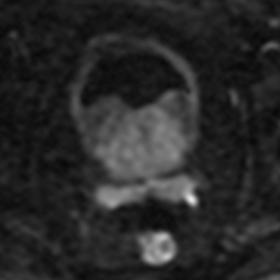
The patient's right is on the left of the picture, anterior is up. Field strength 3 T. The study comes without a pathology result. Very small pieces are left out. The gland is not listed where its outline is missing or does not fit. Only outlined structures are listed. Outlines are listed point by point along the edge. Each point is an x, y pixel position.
Axial diffusion-weighted MRI of the prostate (b = 1500 s/mm²). The prostate is at outline 110,99 127,105 179,105 197,129 193,168 156,185 110,188 89,161 86,148 89,117. No lesion is outlined on this slice.